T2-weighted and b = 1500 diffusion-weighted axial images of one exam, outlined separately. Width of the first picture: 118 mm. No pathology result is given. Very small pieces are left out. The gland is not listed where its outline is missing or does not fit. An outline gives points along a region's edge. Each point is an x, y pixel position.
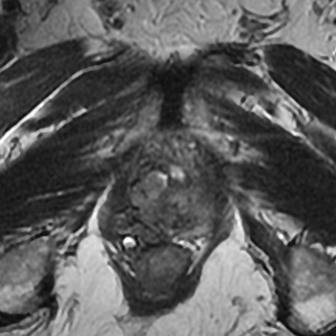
T2: lesion at outline 173,132 212,147 227,201 213,226 168,241 144,240 119,225 133,208 133,180 146,147.
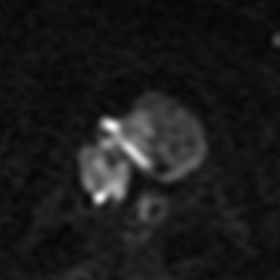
DWI: lesion at outline 140,106 157,117 153,162 121,183 116,202 96,202 81,189 82,160 107,121 130,116.
The lesion outlined on T2 is in the gland on both sides of the midline and measures 42 x 33 mm. The lesion outlined on DWI is in the right side of the gland, crossing the midline.